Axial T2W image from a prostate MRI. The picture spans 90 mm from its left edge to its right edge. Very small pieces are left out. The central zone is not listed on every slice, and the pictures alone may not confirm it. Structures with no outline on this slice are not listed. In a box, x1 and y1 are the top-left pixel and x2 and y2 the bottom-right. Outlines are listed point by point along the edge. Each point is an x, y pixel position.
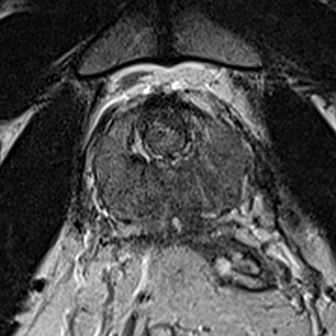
Position of the peripheral zone (PZ): box x1=95 y1=112 x2=254 y2=223. The transition zone is at box x1=132 y1=107 x2=198 y2=165. Anterior fibromuscular stroma: outline 159,96 169,96 177,100 183,100 194,106 198,114 195,115 189,109 185,109 180,105 147,105 139,107 146,100. About 20% of the gland's area here is transition zone.